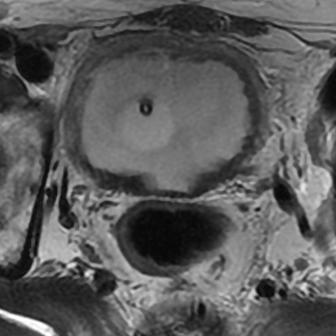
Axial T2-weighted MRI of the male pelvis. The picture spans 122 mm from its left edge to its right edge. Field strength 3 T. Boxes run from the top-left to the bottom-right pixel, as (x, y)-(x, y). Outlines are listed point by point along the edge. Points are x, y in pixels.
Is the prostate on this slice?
No. The slice is superior to the prostate base.